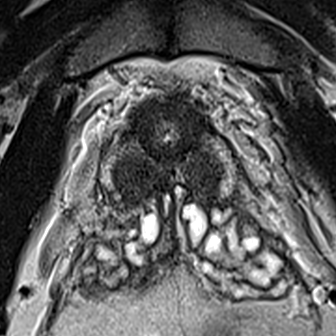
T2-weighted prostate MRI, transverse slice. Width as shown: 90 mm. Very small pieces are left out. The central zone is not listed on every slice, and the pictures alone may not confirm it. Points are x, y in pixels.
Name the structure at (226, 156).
The peripheral zone.